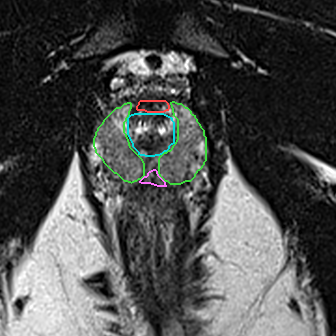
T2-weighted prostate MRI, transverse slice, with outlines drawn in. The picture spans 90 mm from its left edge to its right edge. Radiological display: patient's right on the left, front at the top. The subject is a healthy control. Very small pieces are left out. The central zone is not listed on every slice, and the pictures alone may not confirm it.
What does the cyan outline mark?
The transition zone (TZ).
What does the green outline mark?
The peripheral zone (PZ).
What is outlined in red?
The anterior fibromuscular stroma (AFMS).
On this slice the prostate is 30 mm wide and 23 mm front to back. About 25% of the gland's area here is transition zone. The peripheral zone is hyperintense to the transition zone.